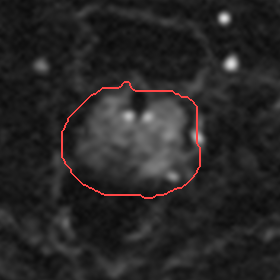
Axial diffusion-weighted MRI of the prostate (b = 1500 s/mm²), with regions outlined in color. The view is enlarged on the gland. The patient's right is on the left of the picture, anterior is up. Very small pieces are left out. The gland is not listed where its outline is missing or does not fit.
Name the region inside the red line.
The prostate.